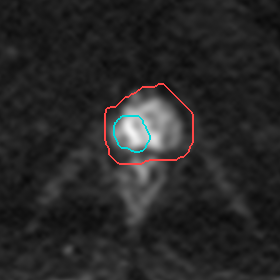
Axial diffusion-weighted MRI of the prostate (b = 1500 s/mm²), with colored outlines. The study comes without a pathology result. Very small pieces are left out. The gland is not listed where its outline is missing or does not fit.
- Outlined in red: the prostate.
- Outlined in cyan: a lesion in the right side of the gland.
The lesion is markedly hyperintense to the adjacent prostate tissue.